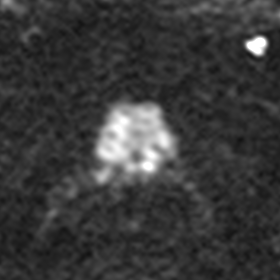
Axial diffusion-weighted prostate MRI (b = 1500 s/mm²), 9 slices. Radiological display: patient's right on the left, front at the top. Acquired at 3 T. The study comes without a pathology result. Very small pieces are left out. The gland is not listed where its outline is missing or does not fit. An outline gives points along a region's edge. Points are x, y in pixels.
Picture 1. Prostate: outline (124, 96) (157, 97) (169, 103) (180, 120) (180, 159) (159, 176) (121, 179) (97, 161) (97, 131) (114, 100).
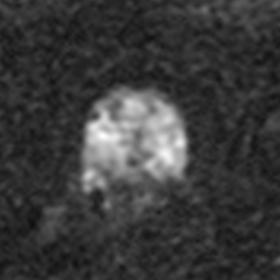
Picture 2. Prostate: outline (111, 87) (156, 90) (182, 103) (196, 117) (196, 171) (180, 188) (128, 192) (119, 198) (95, 198) (85, 191) (78, 121) (88, 101). Lesion 1 (left posterior gland): outline (152, 134) (161, 138) (175, 138) (180, 146) (180, 159) (168, 174) (152, 172). Lesion 2 (right anterior gland): outline (91, 118) (117, 119) (120, 151) (98, 151) (90, 143).
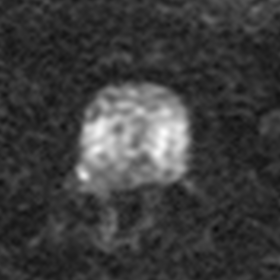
Picture 3. Position of the prostate: outline (129, 77) (164, 78) (192, 100) (196, 108) (193, 173) (174, 189) (95, 198) (82, 192) (75, 181) (72, 129) (98, 84). Lesion 1 is in the left side of the gland, at outline (152, 121) (177, 122) (178, 155) (174, 160) (156, 161) (151, 156). Lesion 2 (right side of the gland): outline (98, 111) (113, 114) (116, 131) (110, 146) (92, 158) (85, 144) (85, 123).
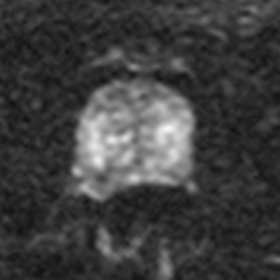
Picture 4. Prostate: outline (109, 74) (146, 74) (167, 81) (199, 104) (205, 116) (205, 163) (189, 188) (98, 198) (75, 184) (75, 123) (88, 88). Lesion 1 lies in the left side of the gland: outline (152, 115) (187, 116) (181, 162) (166, 171) (147, 142). Lesion 2 (right side of the gland): outline (89, 121) (111, 127) (111, 168) (102, 177) (87, 169).
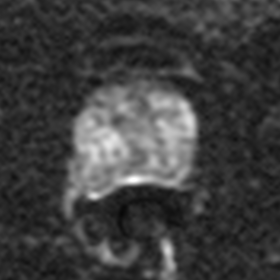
Picture 5. Prostate: outline (118, 71) (156, 71) (199, 91) (205, 100) (205, 188) (201, 192) (122, 195) (89, 208) (69, 207) (65, 161) (69, 123) (91, 91) (91, 79). Lesion 1 is in the left anterior gland, at outline (172, 96) (191, 103) (196, 111) (196, 136) (179, 147) (168, 144) (167, 130) (155, 118) (158, 104). Lesion 2 is in the right side of the gland, at outline (98, 119) (122, 122) (123, 154) (118, 163) (101, 163) (88, 156) (88, 132).
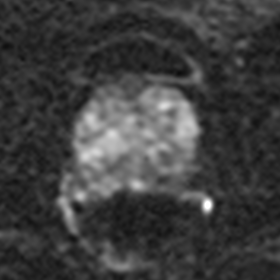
Picture 6. Prostate: outline (123, 81) (182, 84) (202, 107) (202, 156) (192, 173) (166, 195) (98, 201) (91, 197) (72, 156) (72, 139) (87, 114) (94, 85).
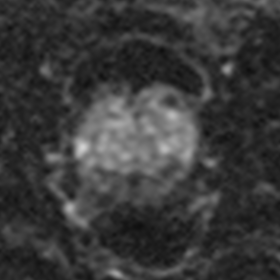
Picture 7. The prostate is at outline (149, 76) (173, 76) (195, 90) (203, 104) (200, 175) (173, 205) (109, 209) (85, 199) (68, 178) (68, 120) (88, 93) (130, 89).
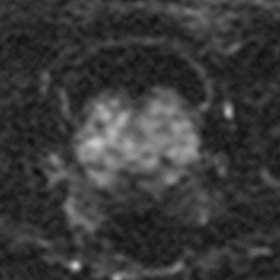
Picture 8. Prostate: outline (99, 90) (177, 93) (202, 107) (205, 150) (185, 192) (173, 198) (101, 198) (82, 188) (69, 166) (65, 136) (82, 100).
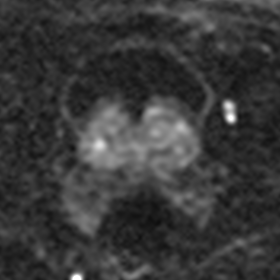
Picture 9. The prostate is at outline (95, 99) (179, 102) (206, 135) (206, 166) (199, 178) (177, 190) (85, 186) (71, 169) (71, 142) (78, 117).
Lesion 1: left side of the gland, outlined on pictures 2 to 5; hyperintense to the adjacent tissue on picture 4. Lesion 2: right side of the gland, outlined on pictures 2 to 5, largest on picture 5; hyperintense to the adjacent tissue on picture 5.